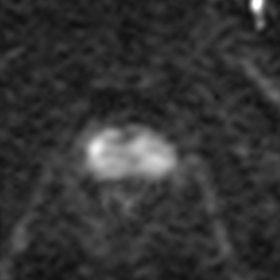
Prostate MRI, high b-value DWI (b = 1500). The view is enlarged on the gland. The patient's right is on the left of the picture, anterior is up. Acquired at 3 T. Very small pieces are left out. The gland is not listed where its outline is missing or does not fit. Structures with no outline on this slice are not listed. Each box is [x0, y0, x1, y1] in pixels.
Prostate: box [79, 126, 180, 188]. No lesion is outlined on this slice.